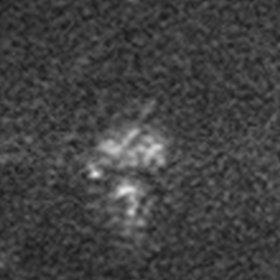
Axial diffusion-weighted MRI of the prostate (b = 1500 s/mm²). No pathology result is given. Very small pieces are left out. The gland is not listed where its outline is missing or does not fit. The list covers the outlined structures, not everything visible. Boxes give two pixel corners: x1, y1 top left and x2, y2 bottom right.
Position of the prostate: box x1=87 y1=111 x2=176 y2=180. The lesion is in the gland on both sides of the midline, at box x1=100 y1=129 x2=163 y2=167. It occupies about 40% of the gland on this slice. Relative to the tissue around it, it is markedly hyperintense.